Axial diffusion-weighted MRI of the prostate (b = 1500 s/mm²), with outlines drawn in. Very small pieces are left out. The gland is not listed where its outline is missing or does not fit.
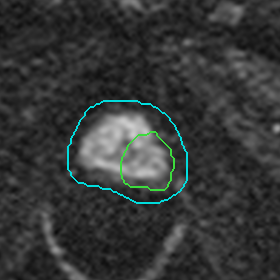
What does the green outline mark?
A lesion in the left side of the gland.
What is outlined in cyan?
The prostate.